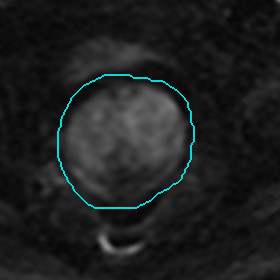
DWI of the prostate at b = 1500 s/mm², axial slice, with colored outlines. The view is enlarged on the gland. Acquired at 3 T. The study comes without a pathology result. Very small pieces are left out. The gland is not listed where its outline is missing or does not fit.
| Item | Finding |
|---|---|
| Cyan | prostate gland |